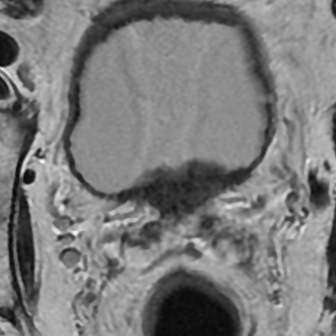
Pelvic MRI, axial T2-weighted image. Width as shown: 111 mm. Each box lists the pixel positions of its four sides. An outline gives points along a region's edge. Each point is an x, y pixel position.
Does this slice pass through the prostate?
The prostate is not on this slice. The slice is superior to the prostate base.